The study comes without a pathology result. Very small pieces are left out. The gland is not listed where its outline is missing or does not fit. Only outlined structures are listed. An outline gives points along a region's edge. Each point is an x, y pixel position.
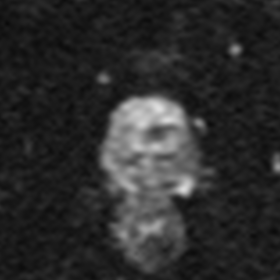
- Prostate MRI, high b-value DWI (b = 2000).
- Prostate gland: outline 143,87 177,91 202,116 220,163 221,183 198,205 136,205 114,194 99,176 95,142 102,131 102,108 117,91.
- This slice has no outlined lesion.